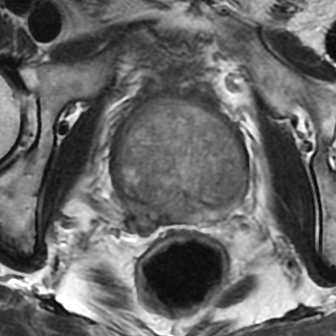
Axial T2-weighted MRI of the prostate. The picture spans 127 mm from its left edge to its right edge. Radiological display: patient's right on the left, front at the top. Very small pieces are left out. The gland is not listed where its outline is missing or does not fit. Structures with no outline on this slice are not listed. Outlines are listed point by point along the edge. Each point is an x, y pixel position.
{"level": "mid-gland", "prostate gland": "outline 170,91 189,91 226,110 245,152 246,194 240,190 202,213 168,212 170,222 208,225 232,215 241,202 237,216 212,227 169,225 145,241 127,238 110,195 112,131 137,102", "central gland": "outline 164,101 214,111 234,130 243,189 230,202 189,214 151,207 128,191 121,175 126,134 135,119", "periprostatic fat": "outline 122,58 139,66 153,66 153,75 148,87 113,121 105,135 102,163 106,198 116,217 116,233 106,238 64,210 64,192 70,177 86,165 87,151 100,127 102,102; outline 211,53 228,54 237,62 252,86 272,137 275,192 288,217 285,230 269,243 242,223 240,202 233,215 209,225 169,222 168,211 201,213 210,210 229,201 241,190 244,195 251,182 248,150 240,123 216,94 205,87 210,77; on both sides of the gland; 0.8 times the gland's area", "lesion": "right posterior peripheral zone; outline 116,183 132,200 165,212 169,219 160,226 136,232 116,200; 24 x 12 mm; mildly hypointense to the adjacent tissue", "central gland share": "about 70% of the gland's area"}